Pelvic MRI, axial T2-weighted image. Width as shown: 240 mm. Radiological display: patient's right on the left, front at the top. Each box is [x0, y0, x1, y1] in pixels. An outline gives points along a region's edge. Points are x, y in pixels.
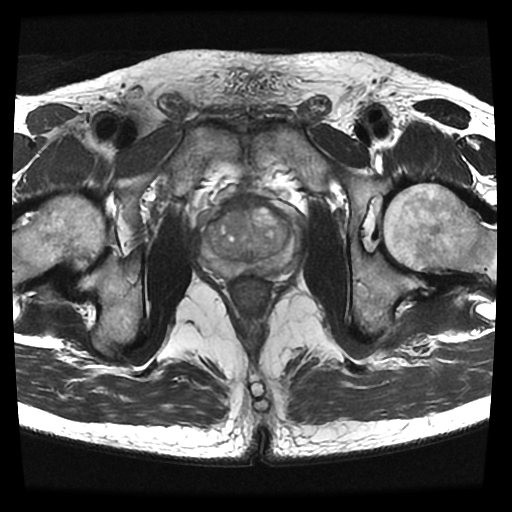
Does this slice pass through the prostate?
Yes.
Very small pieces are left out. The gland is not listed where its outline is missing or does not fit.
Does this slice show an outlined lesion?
No.
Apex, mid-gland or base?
Mid-gland.
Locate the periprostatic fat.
Outline 220,160 236,162 245,174 256,172 270,164 278,164 293,172 308,196 309,214 259,190 244,187 235,189 216,200 201,224 192,229 187,222 188,211 198,180 208,168.
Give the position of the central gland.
Box [207, 191, 295, 265].
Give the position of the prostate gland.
Box [201, 187, 299, 279].